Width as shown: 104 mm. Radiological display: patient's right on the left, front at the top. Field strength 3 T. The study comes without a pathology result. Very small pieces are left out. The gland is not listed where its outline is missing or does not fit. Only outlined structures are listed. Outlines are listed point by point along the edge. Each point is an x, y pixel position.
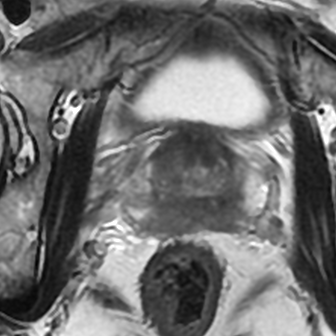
- Axial T2-weighted MRI of the prostate.
- This slice is at the base.
- Position of the prostate: outline 172,126 227,138 250,155 262,180 262,205 250,226 163,237 131,224 133,169.
- The central gland is at outline 193,142 217,142 232,151 240,162 238,177 232,189 216,199 168,202 155,189 156,167 167,148.
- The periprostatic fat appears in 2 pieces: outline 148,125 160,125 163,136 141,157 128,188 128,215 138,241 105,254 80,275 75,260 76,213 88,165 100,150; outline 277,122 297,127 294,203 299,240 286,260 266,239 249,233 265,178 244,141. It lies on both sides of the gland.
- The lesion lies in the prostate region, across the midline: outline 222,195 248,204 241,222 188,232 149,221 149,212 158,206 205,203. Size on this slice: 30 x 10 mm. Relative to the tissue around it, it is mildly hypointense.
- About 35% of the gland's area here is central gland.